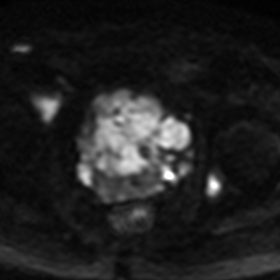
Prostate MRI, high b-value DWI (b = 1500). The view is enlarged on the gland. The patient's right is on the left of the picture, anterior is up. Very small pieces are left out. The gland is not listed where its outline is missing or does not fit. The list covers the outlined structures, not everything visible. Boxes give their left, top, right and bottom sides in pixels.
- The prostate is at box left=72, top=85, right=196, bottom=208.
- The lesion is in the gland on both sides of the midline, at box left=82, top=106, right=189, bottom=177. It occupies about 40% of the gland on this slice. Relative to the tissue around it, it is markedly hyperintense.